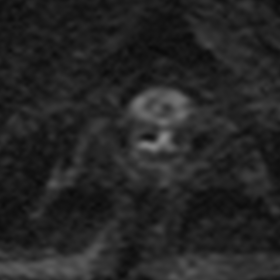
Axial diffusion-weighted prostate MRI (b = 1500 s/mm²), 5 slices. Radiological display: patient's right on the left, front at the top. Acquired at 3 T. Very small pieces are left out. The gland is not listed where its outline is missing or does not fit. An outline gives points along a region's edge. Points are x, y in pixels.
Picture 1. Prostate: outline (164, 74) (206, 94) (206, 120) (185, 135) (125, 134) (118, 126) (118, 98) (139, 77).
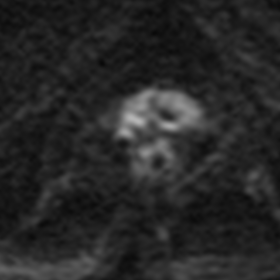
Picture 2. Prostate: outline (139, 77) (185, 77) (202, 87) (220, 108) (216, 141) (196, 152) (102, 165) (94, 157) (94, 105) (106, 90). The lesion is in the right side of the gland, crossing the midline, at outline (116, 96) (151, 104) (158, 113) (186, 114) (191, 122) (186, 137) (112, 152) (103, 143) (103, 120).
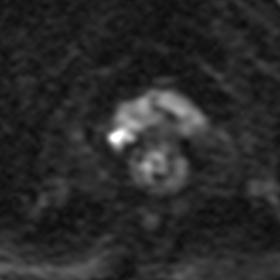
Picture 3. Prostate: outline (115, 76) (196, 84) (217, 109) (216, 138) (196, 158) (143, 165) (120, 177) (102, 172) (84, 151) (84, 129) (94, 98). The lesion lies in the right side of the gland, crossing the midline: outline (121, 90) (132, 90) (138, 95) (136, 109) (153, 123) (176, 122) (183, 138) (182, 148) (176, 152) (144, 152) (123, 159) (105, 158) (97, 148) (97, 131) (108, 101).
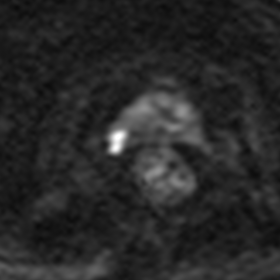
Picture 4. The prostate is at outline (149, 77) (178, 80) (210, 102) (217, 149) (212, 155) (109, 179) (95, 169) (80, 142) (84, 119) (99, 97). The lesion lies in the right side of the gland, crossing the midline: outline (125, 107) (154, 111) (174, 124) (185, 125) (186, 140) (181, 145) (134, 155) (117, 165) (101, 161) (98, 125) (112, 111).
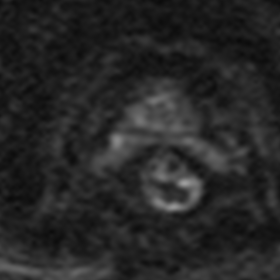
Picture 5. The prostate is at outline (156, 70) (178, 70) (203, 88) (217, 113) (213, 147) (198, 162) (168, 162) (137, 176) (112, 175) (87, 150) (84, 125) (109, 93). The lesion is in the right posterior gland, at outline (115, 111) (130, 111) (140, 124) (162, 125) (166, 141) (161, 152) (143, 162) (111, 161) (101, 147) (101, 126).
{"lesion": "right side of the gland, crossing the midline; pictures 2 to 5"}